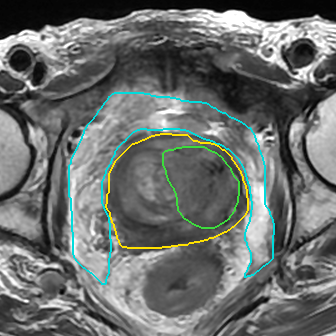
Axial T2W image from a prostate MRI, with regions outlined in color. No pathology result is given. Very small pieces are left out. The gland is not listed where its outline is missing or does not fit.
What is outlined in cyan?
The periprostatic fat.
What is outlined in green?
A lesion in the left side of the gland.
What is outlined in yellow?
The prostate gland.
The slice passes through the prostate at the mid-gland. Relative to the tissue around it, the lesion is mildly hypointense.